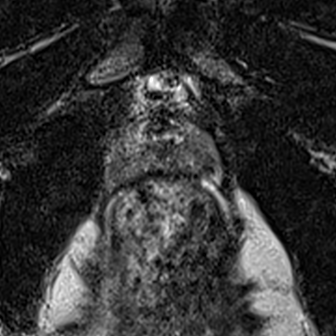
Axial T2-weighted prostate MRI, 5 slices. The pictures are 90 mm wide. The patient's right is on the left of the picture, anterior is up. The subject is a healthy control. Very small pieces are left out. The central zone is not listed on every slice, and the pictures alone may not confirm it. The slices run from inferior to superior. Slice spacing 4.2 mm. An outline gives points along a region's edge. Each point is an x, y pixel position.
Picture 1. The peripheral zone (PZ) is at outline 185,119 214,145 217,169 210,172 150,171 125,182 113,178 110,171 113,151 128,130 142,121 143,132 151,145 162,155 173,158 184,147 182,123.
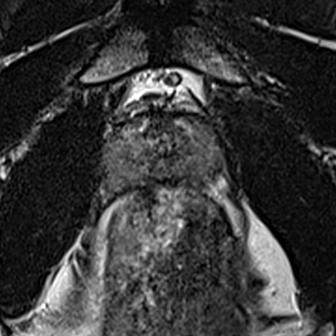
Picture 2. The transition zone (TZ) is at outline 156,130 178,130 182,137 185,155 169,177 149,171 149,135.
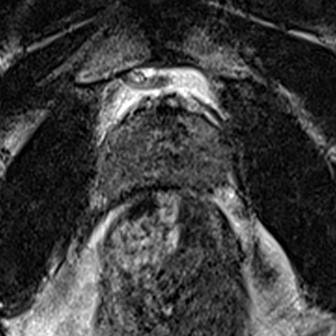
Picture 3. Transition zone (TZ): outline 153,114 185,120 185,150 176,170 154,172 144,163.
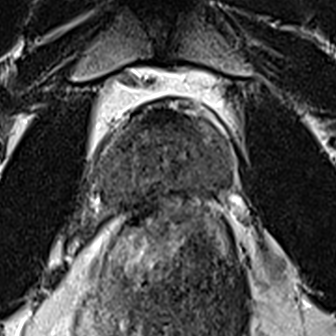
Picture 4. The transition zone (TZ) is at outline 174,122 197,133 191,175 139,173 144,129.
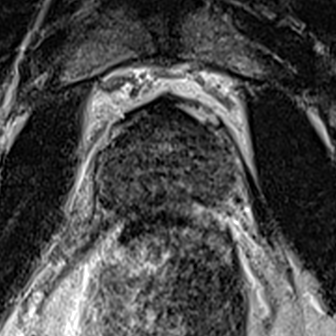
Picture 5. Transition zone (TZ): outline 157,115 176,115 196,130 202,164 189,177 147,175 140,126.
Summary: At its widest (picture 5) the gland measures 35 mm transverse by 28 mm anteroposterior. About 25% of the outlined gland is transition zone.